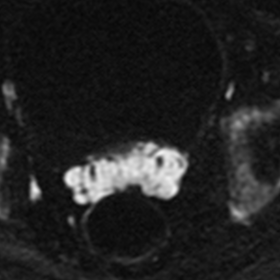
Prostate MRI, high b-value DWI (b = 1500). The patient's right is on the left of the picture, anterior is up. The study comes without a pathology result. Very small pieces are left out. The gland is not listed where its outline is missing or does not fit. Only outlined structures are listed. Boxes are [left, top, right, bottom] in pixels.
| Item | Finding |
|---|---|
| Prostate gland | box [57, 135, 193, 210] |
| Lesion | gland on both sides of the midline; box [62, 144, 187, 206]; about 70% of the gland's cross-section |